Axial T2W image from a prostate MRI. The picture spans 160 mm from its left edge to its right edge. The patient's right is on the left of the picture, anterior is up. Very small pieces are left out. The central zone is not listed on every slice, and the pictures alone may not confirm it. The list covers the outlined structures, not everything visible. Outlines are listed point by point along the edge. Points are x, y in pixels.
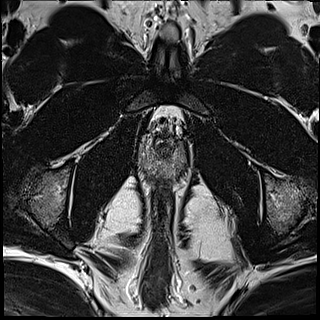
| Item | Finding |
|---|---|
| Peripheral zone (PZ) | outline 148,137 153,137 156,154 164,159 169,158 175,152 180,141 185,142 186,163 184,170 178,176 173,179 158,179 149,174 142,159 144,141 |
| Transition zone (TZ) | outline 160,138 168,138 177,142 175,153 170,157 160,157 156,153 155,143 |
| Anterior fibromuscular stroma | outline 160,133 173,134 176,136 176,139 172,139 170,137 169,138 159,138 157,134 |
| Gland size | 22 x 23 mm (transverse x anteroposterior) |
| Peripheral zone signal | hyperintense to the transition zone |